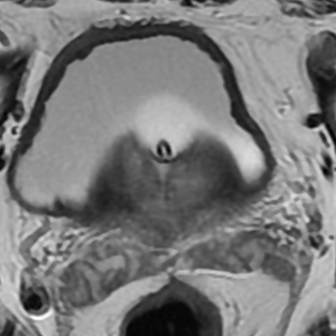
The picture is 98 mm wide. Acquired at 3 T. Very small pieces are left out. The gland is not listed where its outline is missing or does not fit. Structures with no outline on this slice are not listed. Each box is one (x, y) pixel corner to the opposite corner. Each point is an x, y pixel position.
T2-weighted prostate MRI, transverse slice. The slice passes through the prostate at the base. Position of the prostate gland: box (119, 140) to (231, 222). Position of the central gland: (184, 187). No lesion is outlined on this slice.